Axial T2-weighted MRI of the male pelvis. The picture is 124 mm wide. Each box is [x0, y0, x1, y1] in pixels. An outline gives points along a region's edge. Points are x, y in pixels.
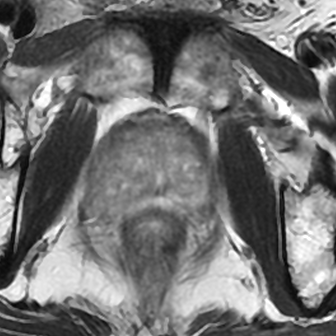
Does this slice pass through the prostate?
Yes.
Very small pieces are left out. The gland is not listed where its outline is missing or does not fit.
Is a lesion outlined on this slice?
No.
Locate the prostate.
Box [85, 111, 211, 219].
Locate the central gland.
Box [108, 118, 196, 190].
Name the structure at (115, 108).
The periprostatic fat.